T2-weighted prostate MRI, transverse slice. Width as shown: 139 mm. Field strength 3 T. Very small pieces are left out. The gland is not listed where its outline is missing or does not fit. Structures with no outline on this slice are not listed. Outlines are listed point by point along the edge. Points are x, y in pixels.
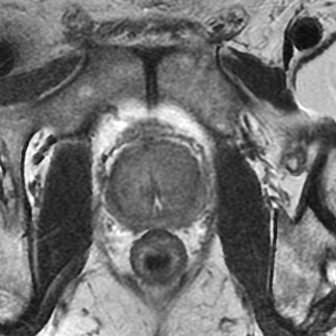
- The slice passes through the prostate at the mid-gland.
- Prostate gland: outline (148, 134) (188, 143) (207, 164) (209, 205) (187, 226) (141, 232) (117, 223) (104, 200) (104, 171) (113, 148).
- Position of the central gland: outline (155, 139) (175, 142) (196, 157) (200, 178) (182, 211) (140, 219) (117, 207) (112, 169) (121, 150).
- The periprostatic fat is at outline (125, 96) (136, 96) (149, 106) (179, 105) (207, 129) (215, 143) (220, 163) (216, 208) (207, 224) (200, 225) (199, 222) (212, 197) (213, 184) (208, 161) (188, 137) (157, 124) (141, 125) (128, 131) (112, 148) (102, 170) (101, 195) (103, 201) (112, 218) (128, 234) (102, 228) (100, 222) (92, 217) (89, 149) (94, 129) (105, 105) (114, 99). It is outlined anterior to and on both sides of the prostate.
- This slice has no outlined lesion.
- About 65% of the gland's area here is central gland.